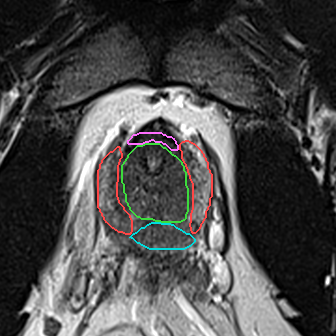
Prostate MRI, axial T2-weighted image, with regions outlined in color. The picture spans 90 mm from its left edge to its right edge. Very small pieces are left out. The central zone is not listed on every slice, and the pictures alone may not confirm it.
Outlines: The magenta line outlines the anterior fibromuscular stroma (AFMS). The cyan line outlines the central zone. Red: the peripheral zone. Green: the transition zone (TZ).
The gland measures 31 mm transverse by 32 mm anteroposterior on this slice. The peripheral zone has higher T2 signal than the transition zone.